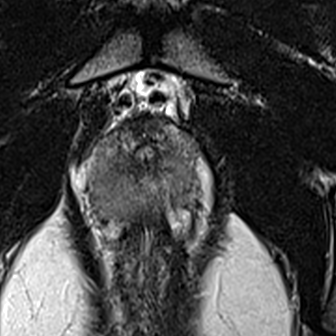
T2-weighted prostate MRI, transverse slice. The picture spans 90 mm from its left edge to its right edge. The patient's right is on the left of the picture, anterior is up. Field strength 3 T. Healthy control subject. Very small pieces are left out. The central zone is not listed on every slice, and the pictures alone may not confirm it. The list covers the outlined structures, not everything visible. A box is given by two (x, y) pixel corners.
Findings: Peripheral zone (PZ): box (89, 129)-(199, 221). The anterior fibromuscular stroma (AFMS) is at box (125, 118)-(162, 127).